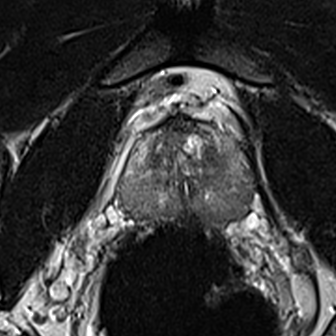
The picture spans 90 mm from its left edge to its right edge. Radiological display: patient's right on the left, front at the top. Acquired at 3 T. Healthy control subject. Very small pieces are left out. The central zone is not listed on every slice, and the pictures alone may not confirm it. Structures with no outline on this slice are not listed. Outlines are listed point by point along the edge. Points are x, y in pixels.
T2-weighted prostate MRI, transverse slice. The peripheral zone lies on both sides: on the right at outline 160,128 162,133 155,142 155,166 162,179 173,186 175,202 156,221 146,221 125,210 117,187 142,137; on the left at outline 206,124 214,124 231,138 252,170 254,191 240,218 218,221 196,202 198,191 215,182 224,169 226,153 211,141. The transition zone is at outline 170,132 209,136 224,153 222,174 212,184 164,180 155,165 155,143. Anterior fibromuscular stroma (AFMS): outline 177,117 196,121 200,128 197,130 163,129 165,124 172,122. The gland measures 37 mm transverse by 29 mm anteroposterior on this slice.